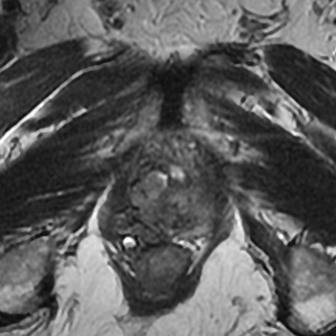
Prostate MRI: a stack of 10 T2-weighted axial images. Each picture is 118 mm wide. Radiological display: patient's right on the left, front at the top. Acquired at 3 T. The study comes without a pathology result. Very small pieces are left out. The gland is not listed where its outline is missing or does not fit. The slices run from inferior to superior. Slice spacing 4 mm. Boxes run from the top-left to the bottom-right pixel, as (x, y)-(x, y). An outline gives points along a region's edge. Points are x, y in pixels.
Picture 1, apex. The lesion (gland on both sides of the midline): box (121, 133)-(226, 240).
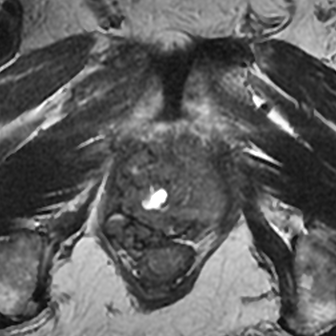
Picture 2, apex. The lesion is in the right side of the gland, at box (107, 147)-(164, 244).
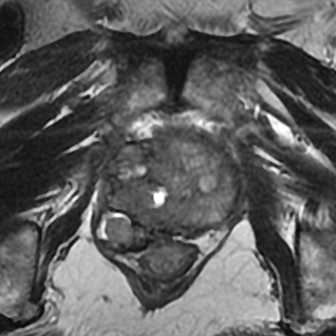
Picture 3, mid-gland. Position of the periprostatic fat: outline (189, 108) (210, 112) (224, 124) (224, 131) (200, 125) (186, 125) (180, 128) (155, 125) (151, 128) (151, 133) (140, 140) (126, 141) (124, 138) (126, 128) (135, 119) (150, 111) (183, 111). The lesion lies in the right side of the gland, crossing the midline: box (99, 128)-(191, 244).
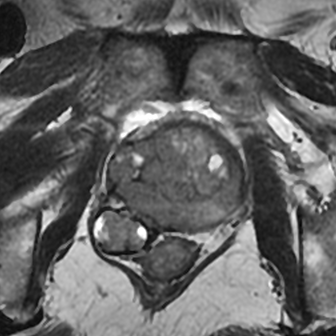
Picture 4, mid-gland. The periprostatic fat is at outline (188, 96) (203, 96) (235, 114) (246, 137) (244, 162) (222, 135) (202, 116) (191, 112) (170, 112) (117, 145) (122, 121) (134, 104) (144, 99) (174, 100). The lesion lies in the right side of the gland, crossing the midline: box (96, 131)-(195, 251).
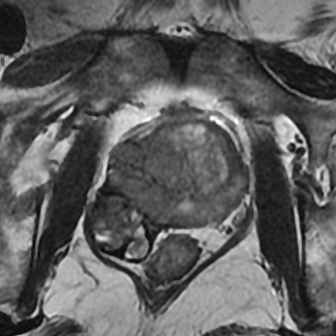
Picture 5, mid-gland. The periprostatic fat is at outline (157, 77) (167, 77) (179, 84) (199, 83) (213, 87) (242, 114) (255, 161) (255, 191) (250, 202) (245, 203) (250, 192) (250, 178) (231, 134) (199, 110) (179, 108) (160, 116) (113, 149) (107, 160) (107, 180) (99, 195) (87, 204) (94, 165) (114, 115) (142, 84). The lesion is in the right side of the gland, at box (95, 128)-(183, 257).
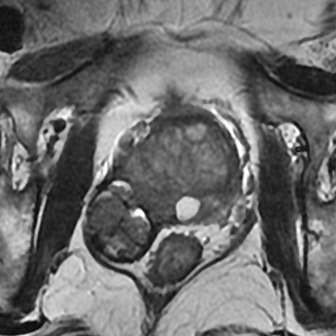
Picture 6, mid-gland. The periprostatic fat is at outline (153, 48) (223, 52) (243, 77) (254, 115) (260, 195) (250, 220) (235, 235) (222, 236) (222, 227) (243, 196) (242, 163) (235, 142) (208, 113) (178, 103) (164, 107) (122, 149) (110, 175) (82, 205) (99, 127) (128, 64). The lesion is in the right side of the gland, at outline (152, 138) (158, 139) (160, 157) (174, 187) (172, 211) (146, 225) (138, 249) (118, 254) (101, 238) (90, 216) (122, 179) (134, 155).
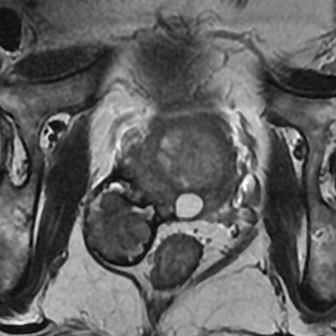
Picture 7, mid-gland. The periprostatic fat lies on both sides: on the right at (90, 136); on the left at box (200, 37)-(268, 197). The lesion is in the right side of the gland, at outline (161, 120) (159, 157) (180, 186) (170, 212) (148, 216) (142, 249) (131, 257) (110, 256) (92, 236) (92, 207) (103, 188) (130, 180) (130, 164).
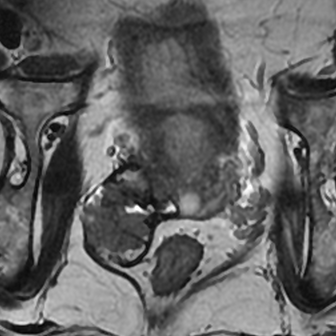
Picture 8, base. The lesion is in the right side of the gland, crossing the midline, at outline (158, 131) (179, 163) (179, 186) (167, 203) (147, 211) (142, 244) (123, 260) (91, 239) (85, 212) (99, 192) (146, 166).
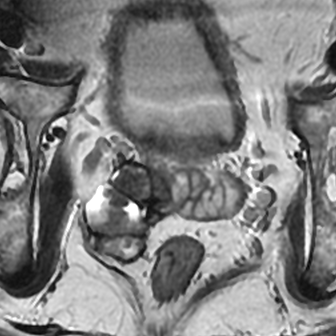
Picture 9. The lesion (prostate region, right of the midline): box (106, 154)-(176, 225).
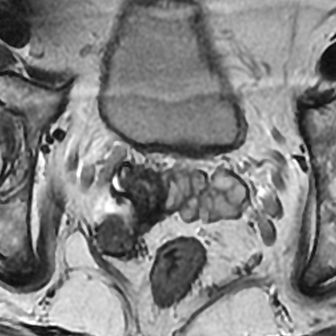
Picture 10. The lesion lies in the prostate region, right of the midline: box (91, 151)-(172, 261).
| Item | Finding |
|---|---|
| Gland | 54 x 52 mm (transverse x anteroposterior) at its widest |
| Lesion | right side of the gland, crossing the midline; pictures 1 to 10, about 28 mL |
| Periprostatic fat | about 15 mL outlined, 0.3 times the gland's volume |